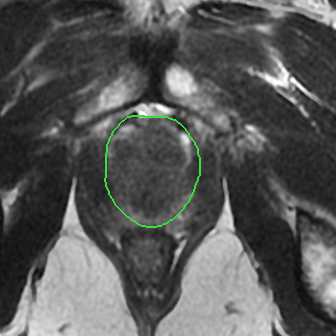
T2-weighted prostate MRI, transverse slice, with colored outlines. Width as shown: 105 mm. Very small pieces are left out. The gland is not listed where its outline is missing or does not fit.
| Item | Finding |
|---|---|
| Green | prostate gland |
This slice is at the apex.